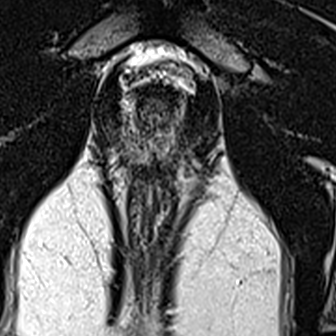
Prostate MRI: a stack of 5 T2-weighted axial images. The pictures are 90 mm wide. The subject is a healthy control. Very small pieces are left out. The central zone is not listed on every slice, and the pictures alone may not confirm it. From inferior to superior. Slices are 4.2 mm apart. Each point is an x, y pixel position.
Picture 1. Position of the anterior fibromuscular stroma (AFMS): (143, 92).
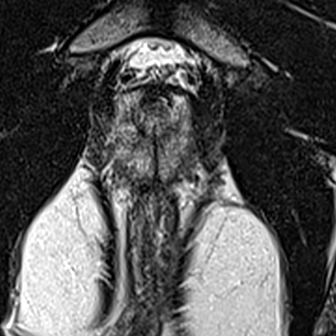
Picture 2. Position of the anterior fibromuscular stroma (AFMS): (156, 94).
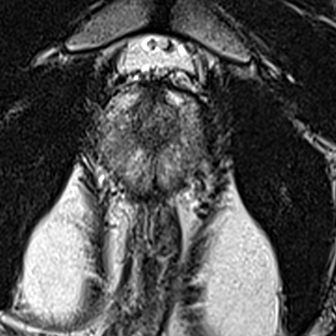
Picture 3. Anterior fibromuscular stroma (AFMS): (157, 91).
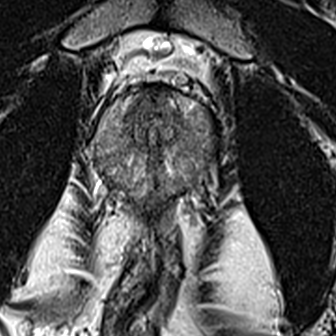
Picture 4. Position of the anterior fibromuscular stroma (AFMS): (154, 95).
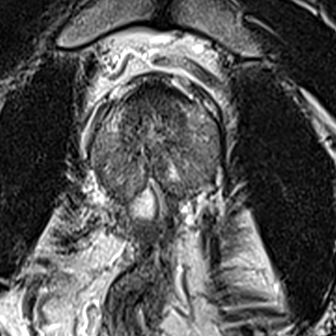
Picture 5. The anterior fibromuscular stroma (AFMS) is at (160, 90).
- Largest cross-section on picture 5: 33 x 35 mm (transverse x anteroposterior).
- The transition zone accounts for about 25% of the outlined gland volume.
- The peripheral zone accounts for about 60% of the outlined gland volume.